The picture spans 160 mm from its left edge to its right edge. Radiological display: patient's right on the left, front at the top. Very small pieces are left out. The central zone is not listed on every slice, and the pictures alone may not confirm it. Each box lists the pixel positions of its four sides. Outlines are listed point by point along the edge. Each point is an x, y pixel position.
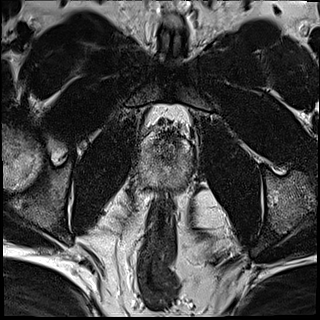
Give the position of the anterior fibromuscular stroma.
Outline (159, 133) (172, 133) (175, 134) (180, 139) (181, 143) (173, 139) (163, 138).
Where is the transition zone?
Box left=154, top=139, right=185, bottom=168.
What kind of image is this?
Axial T2-weighted MRI of the prostate.
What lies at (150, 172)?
The peripheral zone (PZ).